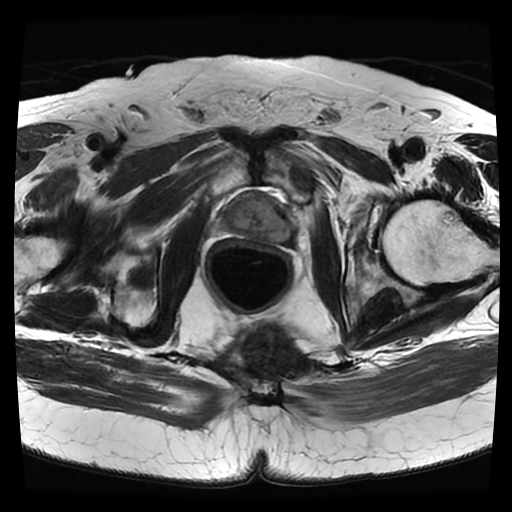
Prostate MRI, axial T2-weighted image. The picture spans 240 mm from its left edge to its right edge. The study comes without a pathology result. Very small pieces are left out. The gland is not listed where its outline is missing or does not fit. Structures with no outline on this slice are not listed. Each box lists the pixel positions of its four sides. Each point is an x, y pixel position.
The slice passes through the prostate at the mid-gland. Position of the prostate: box left=219, top=189, right=297, bottom=252. Periprostatic fat: (271, 192). It lies anterior to and on both sides of the gland. The lesion (left side of the gland): box left=255, top=202, right=294, bottom=247. Size on this slice: 27 x 16 mm. It occupies about 40% of the gland on this slice.